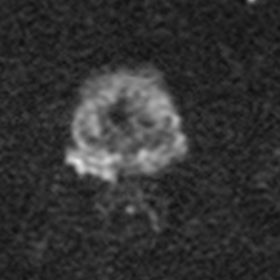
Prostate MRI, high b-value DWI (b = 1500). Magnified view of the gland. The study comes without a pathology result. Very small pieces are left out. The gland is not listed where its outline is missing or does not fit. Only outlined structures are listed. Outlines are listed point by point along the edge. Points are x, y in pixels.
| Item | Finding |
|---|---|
| Prostate | outline (116, 69) (147, 69) (160, 80) (173, 113) (185, 130) (185, 148) (170, 164) (159, 169) (117, 177) (91, 177) (78, 171) (68, 159) (73, 109) (81, 87) (96, 74) |
| Lesion | none outlined |